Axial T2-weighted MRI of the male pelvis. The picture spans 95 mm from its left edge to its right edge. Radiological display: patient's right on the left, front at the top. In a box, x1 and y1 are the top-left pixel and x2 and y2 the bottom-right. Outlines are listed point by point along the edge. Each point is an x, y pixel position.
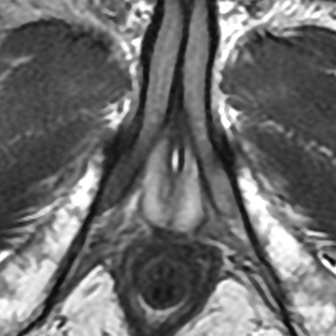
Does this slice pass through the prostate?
No. The slice is inferior to the prostate apex.